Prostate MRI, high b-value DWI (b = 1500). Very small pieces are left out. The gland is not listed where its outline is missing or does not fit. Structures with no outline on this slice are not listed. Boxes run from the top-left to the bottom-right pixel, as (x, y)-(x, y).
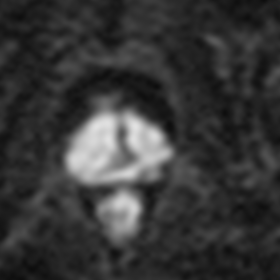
Findings: Prostate gland: box (59, 105)-(186, 197). No lesion is outlined on this slice.